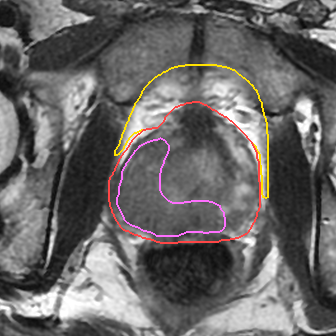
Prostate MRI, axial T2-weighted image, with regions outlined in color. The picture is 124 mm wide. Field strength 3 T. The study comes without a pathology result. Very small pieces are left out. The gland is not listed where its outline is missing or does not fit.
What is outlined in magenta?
A lesion in the right side of the gland, crossing the midline.
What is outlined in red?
The prostate gland.
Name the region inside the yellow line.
The periprostatic adipose tissue.